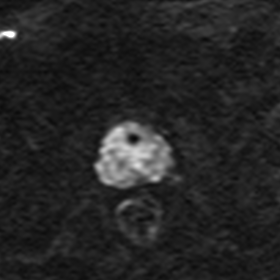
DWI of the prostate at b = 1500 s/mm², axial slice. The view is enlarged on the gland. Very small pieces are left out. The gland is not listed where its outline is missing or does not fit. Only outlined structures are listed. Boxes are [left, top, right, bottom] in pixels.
Position of the prostate gland: box [88, 114, 173, 191]. This slice has no outlined lesion.